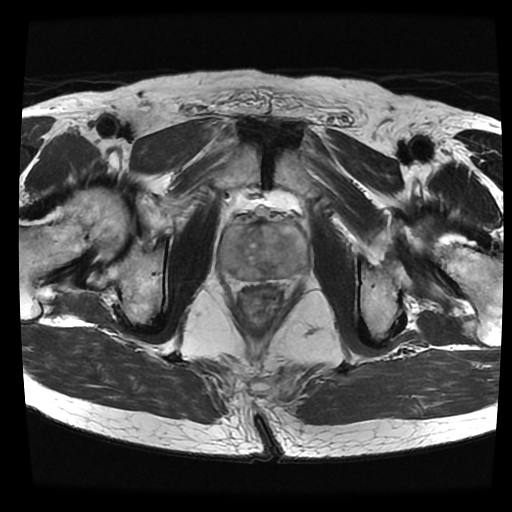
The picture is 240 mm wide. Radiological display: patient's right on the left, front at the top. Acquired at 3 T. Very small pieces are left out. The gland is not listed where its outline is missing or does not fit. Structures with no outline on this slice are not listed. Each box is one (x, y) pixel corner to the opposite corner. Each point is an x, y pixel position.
- Axial T2W image from a prostate MRI.
- Level: mid-gland.
- Prostate gland: box (216, 205) to (313, 284).
- The central gland is at (262, 246).
- The periprostatic fat is at (279, 198). It lies anterior to the gland, on both sides of the midline, more on the right. Anterior midline fat thickness: 7 mm. Fat-to-gland area ratio on this slice: about 0.3.
- The lesion lies in the right posterior peripheral zone: (235, 270). It measures 8 x 6 mm.
- The gland measures 45 mm transverse by 37 mm anteroposterior on this slice.